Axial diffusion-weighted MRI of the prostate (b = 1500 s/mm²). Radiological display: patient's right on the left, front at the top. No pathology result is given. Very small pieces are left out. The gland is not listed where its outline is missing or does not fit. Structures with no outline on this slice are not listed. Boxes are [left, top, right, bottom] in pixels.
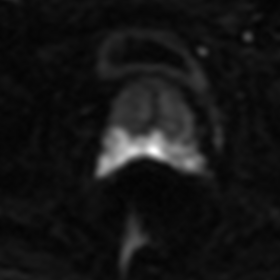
{"prostate": "box [91, 74, 212, 185]", "lesion": "prostate region, across the midline; box [100, 121, 199, 172]; about 35% of the gland's cross-section; markedly hyperintense to the adjacent tissue"}